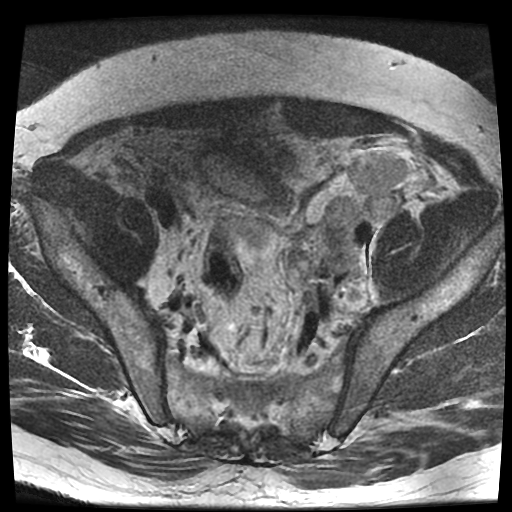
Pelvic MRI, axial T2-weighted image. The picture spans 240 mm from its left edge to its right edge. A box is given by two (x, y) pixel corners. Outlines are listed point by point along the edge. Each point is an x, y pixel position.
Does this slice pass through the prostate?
The prostate is not on this slice. The slice lies above the base of the gland.